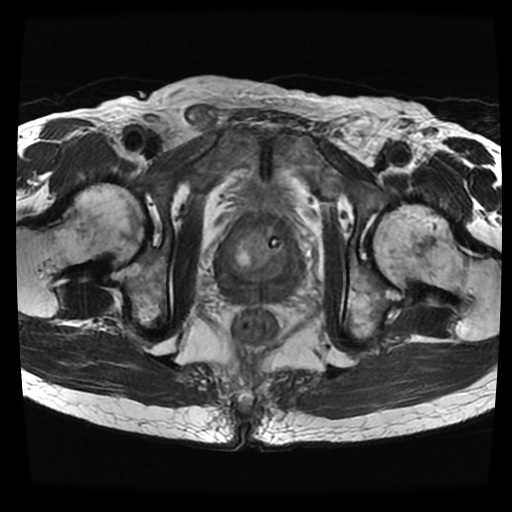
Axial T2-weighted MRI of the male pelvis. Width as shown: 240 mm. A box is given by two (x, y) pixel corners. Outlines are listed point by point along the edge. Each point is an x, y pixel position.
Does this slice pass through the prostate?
Yes.
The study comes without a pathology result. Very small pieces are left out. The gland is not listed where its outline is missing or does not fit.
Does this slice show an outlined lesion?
Yes, one.
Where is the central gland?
Box (220, 222)-(291, 283).
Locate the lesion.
Box (263, 276)-(299, 302).
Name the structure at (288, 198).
The periprostatic adipose tissue.
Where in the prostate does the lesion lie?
In the left posterior gland.
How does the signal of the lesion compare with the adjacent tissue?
Mildly hypointense.
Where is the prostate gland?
Box (212, 212)-(308, 308).